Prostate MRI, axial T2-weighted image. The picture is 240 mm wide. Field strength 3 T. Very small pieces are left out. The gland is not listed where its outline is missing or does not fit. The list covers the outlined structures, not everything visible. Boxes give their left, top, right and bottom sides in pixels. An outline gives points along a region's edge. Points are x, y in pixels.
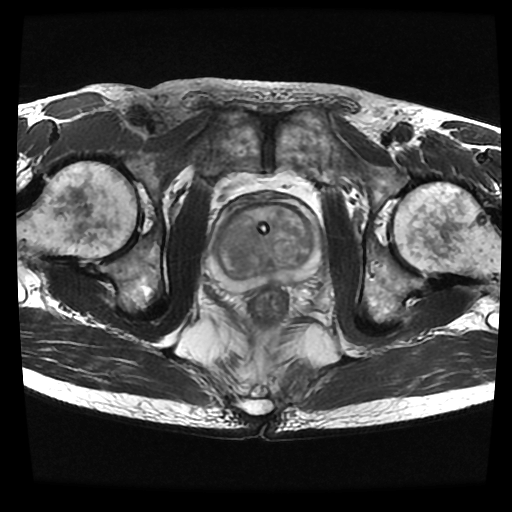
Findings: Level: mid-gland. Position of the prostate: box left=205, top=198, right=324, bottom=293. The central gland is at box left=217, top=201, right=314, bottom=281. Position of the periprostatic fat: outline (289, 167) (310, 175) (318, 184) (325, 200) (328, 231) (323, 231) (313, 212) (294, 198) (258, 198) (234, 204) (206, 235) (209, 190) (217, 176) (226, 170) (264, 172). It is outlined anterior to the prostate. Its area is about 0.4 times that of the gland on this slice. The lesion (right central gland): box left=221, top=213, right=257, bottom=259. Size on this slice: 23 x 16 mm. The gland measures 56 mm transverse by 45 mm anteroposterior on this slice.